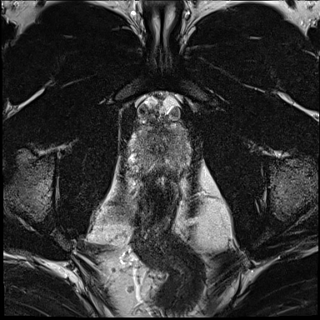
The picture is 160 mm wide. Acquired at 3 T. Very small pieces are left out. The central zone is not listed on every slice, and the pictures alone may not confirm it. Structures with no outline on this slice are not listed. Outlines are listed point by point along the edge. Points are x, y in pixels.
Axial T2-weighted MRI of the prostate. The peripheral zone lies on both sides: on the right at outline 143,126 152,127 148,135 148,150 158,160 148,172 138,172 128,162 127,150 134,131; on the left at outline 170,122 178,122 187,134 189,163 181,171 164,158 172,140 172,135 168,129. Transition zone (TZ): outline 155,127 166,127 171,134 168,152 162,156 155,156 148,150 148,136. Position of the anterior fibromuscular stroma: outline 153,121 166,121 168,125 165,127 153,127 149,123. On this slice the prostate is 31 mm wide and 25 mm front to back. The transition zone makes up about 20% of the gland's cross-section. The peripheral zone has higher T2 signal than the transition zone.